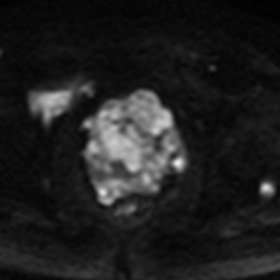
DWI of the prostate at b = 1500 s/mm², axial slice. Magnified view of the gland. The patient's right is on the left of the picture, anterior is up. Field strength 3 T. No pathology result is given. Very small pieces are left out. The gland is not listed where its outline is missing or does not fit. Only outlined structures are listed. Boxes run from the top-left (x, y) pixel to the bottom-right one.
The prostate is at box (77, 85) to (194, 213). The lesion lies in the right side of the gland, crossing the midline: box (84, 97) to (172, 177). It takes up about 40% of the gland's cross-section. Relative to the tissue around it, it is hyperintense.